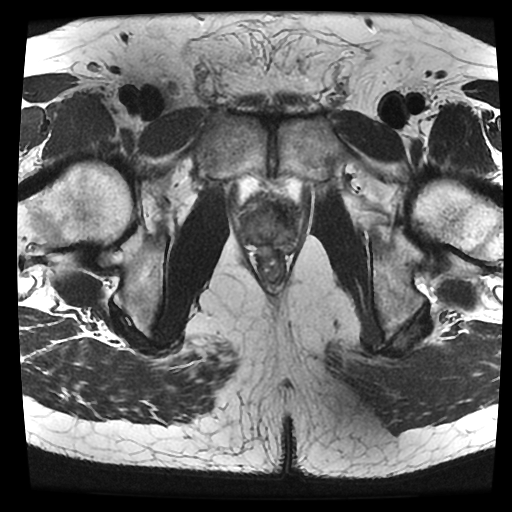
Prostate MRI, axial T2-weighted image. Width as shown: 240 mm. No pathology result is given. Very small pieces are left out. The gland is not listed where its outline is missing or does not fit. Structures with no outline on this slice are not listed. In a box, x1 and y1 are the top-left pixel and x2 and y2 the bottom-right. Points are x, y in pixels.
- Prostate gland: box x1=235 y1=193 x2=307 y2=253.
- The periprostatic adipose tissue is at (248, 181). It is outlined anterior to the prostate. Anterior midline fat thickness: 7 mm.
- The lesion is in the left side of the gland, at box x1=272 y1=198 x2=301 y2=247. It measures 24 x 13 mm. It takes up about 30% of the gland's cross-section. Relative to the tissue around it, it is mildly hypointense.